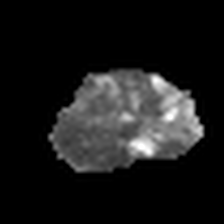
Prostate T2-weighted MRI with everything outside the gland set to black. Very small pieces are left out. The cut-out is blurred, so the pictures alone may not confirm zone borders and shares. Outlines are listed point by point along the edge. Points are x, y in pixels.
Picture 1. Central gland: outline 111,69 151,74 161,97 160,123 152,132 106,133 79,115 73,96 84,78.
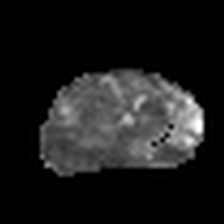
Picture 2. The central gland is at outline 111,68 143,69 174,100 174,123 160,142 98,143 74,124 78,92.
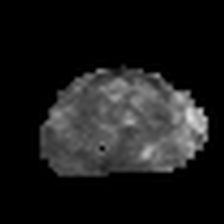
Picture 3. The central gland is at outline 119,65 160,74 178,94 178,121 169,136 134,151 89,142 74,119 75,100 92,75.
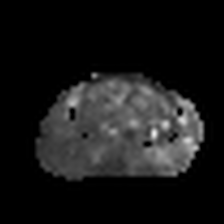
Picture 4. Position of the central gland: outline 95,73 140,73 172,91 181,118 177,132 167,142 142,146 94,142 80,133 75,92.
About 45% of the outlined gland is central gland. About 55% of the outlined gland is peripheral zone.